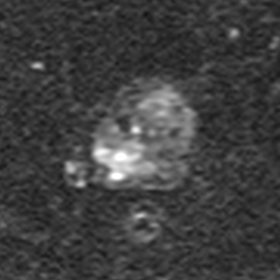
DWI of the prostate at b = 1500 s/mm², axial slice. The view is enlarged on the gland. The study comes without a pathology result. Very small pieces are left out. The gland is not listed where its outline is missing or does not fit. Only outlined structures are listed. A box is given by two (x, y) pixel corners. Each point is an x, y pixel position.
The prostate is at box (78, 71)-(206, 202). The lesion is in the right posterior gland, at (122, 159). Relative to the tissue around it, it is markedly hyperintense.